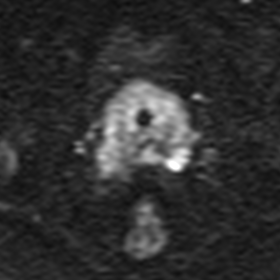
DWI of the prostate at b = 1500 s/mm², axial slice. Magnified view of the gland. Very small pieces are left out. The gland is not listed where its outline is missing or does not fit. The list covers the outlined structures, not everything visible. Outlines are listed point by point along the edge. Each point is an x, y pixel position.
Findings: Position of the prostate gland: outline 129,65 151,65 183,79 206,112 210,164 203,181 182,195 162,192 151,182 139,182 121,192 99,192 80,177 80,130 90,103 105,82. Lesion 1 (right posterior gland): outline 106,125 116,126 127,149 127,169 115,179 97,178 93,171 93,142. Lesion 2 (left posterior gland): outline 177,139 189,139 193,143 193,168 183,178 164,178 160,174 160,153. Relative to the tissue around it, it is hyperintense.